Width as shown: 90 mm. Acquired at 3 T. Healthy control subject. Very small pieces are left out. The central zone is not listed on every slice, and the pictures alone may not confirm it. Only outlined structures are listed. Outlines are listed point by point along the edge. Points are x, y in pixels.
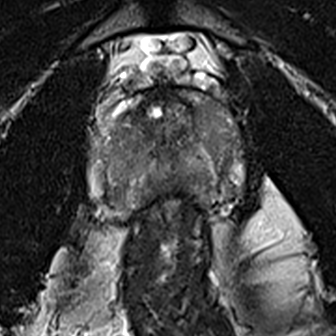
Findings: T2-weighted prostate MRI, transverse slice. Peripheral zone: outline 187,93 203,96 227,111 239,134 243,177 233,199 204,202 195,197 194,187 180,175 164,174 145,186 133,204 114,202 103,176 107,143 134,113 155,154 174,152 196,126 194,106. Transition zone: outline 157,102 185,102 196,115 190,139 168,152 150,148 135,122 140,106. Position of the anterior fibromuscular stroma: outline 159,90 178,92 186,101 139,105 146,96. The transition zone makes up about 20% of the gland's cross-section.